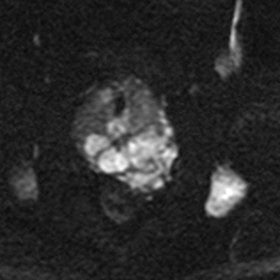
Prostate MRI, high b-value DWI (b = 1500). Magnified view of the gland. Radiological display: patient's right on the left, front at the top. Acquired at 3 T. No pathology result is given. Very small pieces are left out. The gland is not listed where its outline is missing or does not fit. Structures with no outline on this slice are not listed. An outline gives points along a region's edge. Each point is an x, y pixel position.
Findings: The prostate is at outline (112, 76) (135, 76) (143, 80) (172, 112) (184, 131) (188, 144) (188, 175) (177, 195) (171, 199) (142, 200) (104, 185) (91, 183) (75, 169) (69, 157) (66, 130) (69, 113). The lesion is in the posterior gland on both sides of the midline, at outline (141, 126) (163, 126) (177, 149) (176, 178) (174, 184) (166, 190) (132, 188) (96, 170) (82, 158) (78, 150) (80, 139) (95, 131) (107, 131) (118, 137) (132, 137). It occupies about 40% of the gland on this slice. Relative to the tissue around it, it is markedly hyperintense.